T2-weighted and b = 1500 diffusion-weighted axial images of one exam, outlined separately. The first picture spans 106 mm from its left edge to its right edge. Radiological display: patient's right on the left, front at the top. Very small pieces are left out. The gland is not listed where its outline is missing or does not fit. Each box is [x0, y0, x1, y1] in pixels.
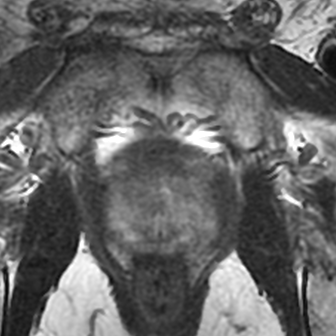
T2: lesion at box [125, 140, 187, 175].
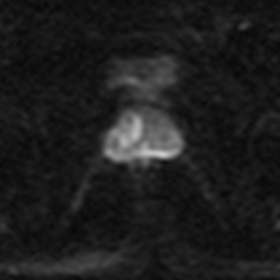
DWI: lesion at box [113, 110, 146, 150].
The lesion outlined on T2 is in the right anterior gland, crossing the midline and measures 20 x 11 mm. The lesion outlined on DWI is in the right side of the gland.